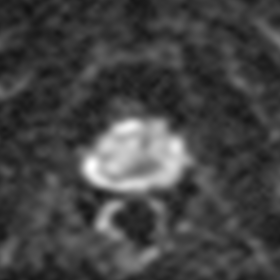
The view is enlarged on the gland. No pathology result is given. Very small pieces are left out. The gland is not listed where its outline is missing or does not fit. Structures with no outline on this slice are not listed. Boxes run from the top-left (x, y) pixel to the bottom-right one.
{"study": "Axial diffusion-weighted MRI of the prostate (b = 1500 s/mm²)", "prostate gland": "box (73, 105) to (195, 201)", "lesion": "none outlined"}